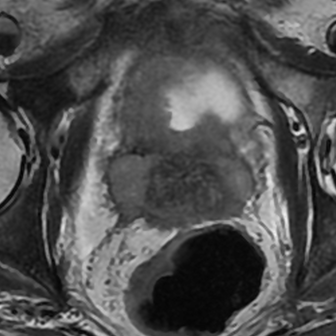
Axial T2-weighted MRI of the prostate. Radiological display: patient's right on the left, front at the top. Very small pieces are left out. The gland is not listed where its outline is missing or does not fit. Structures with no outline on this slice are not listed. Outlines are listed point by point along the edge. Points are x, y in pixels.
- The lesion is in the prostate region, across the midline, at outline (122, 149) (229, 153) (244, 160) (261, 193) (233, 216) (157, 233) (127, 221) (103, 188) (108, 161).